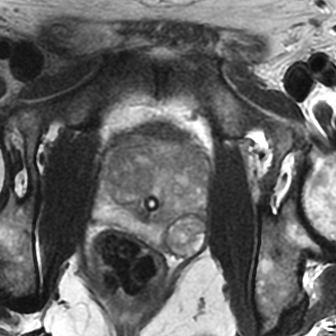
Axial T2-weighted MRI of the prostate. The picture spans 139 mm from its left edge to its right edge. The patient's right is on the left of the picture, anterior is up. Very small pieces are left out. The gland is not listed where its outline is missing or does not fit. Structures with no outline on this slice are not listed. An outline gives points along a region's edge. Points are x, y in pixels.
Findings: The slice passes through the prostate at the mid-gland. Prostate: outline 148,115 165,116 204,137 220,154 211,247 195,262 169,261 120,229 89,219 105,132. The central gland is at outline 147,122 172,123 216,155 206,241 194,257 166,252 161,228 134,222 104,190 101,159 112,130. Periprostatic adipose tissue: outline 129,86 143,88 159,98 177,92 199,94 206,103 215,126 216,146 171,120 157,116 120,123 107,131 98,132 107,102. It lies anterior to the gland. In the midline the fat in front of the gland is 8 mm thick. The lesion is in the right anterior central gland, at outline 119,132 136,132 150,137 149,146 136,149 138,159 154,171 153,188 148,194 137,195 124,190 108,176 114,137. Size on this slice: 28 x 19 mm. It is mildly hypointense to the adjacent prostate tissue. The gland measures 53 mm transverse by 60 mm anteroposterior on this slice.